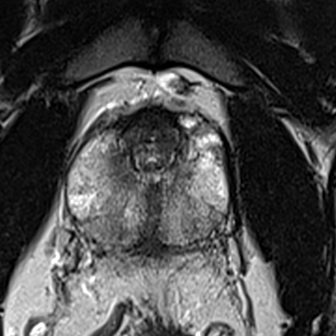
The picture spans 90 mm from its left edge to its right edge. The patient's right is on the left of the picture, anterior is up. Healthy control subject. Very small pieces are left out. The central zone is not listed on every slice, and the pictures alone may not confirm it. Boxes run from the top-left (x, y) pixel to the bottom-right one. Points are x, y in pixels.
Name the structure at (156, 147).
The transition zone.
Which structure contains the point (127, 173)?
The central zone.
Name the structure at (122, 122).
The anterior fibromuscular stroma.
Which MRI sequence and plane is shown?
Axial T2-weighted MRI of the prostate.
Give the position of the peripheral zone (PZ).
Box (67, 115) to (229, 247).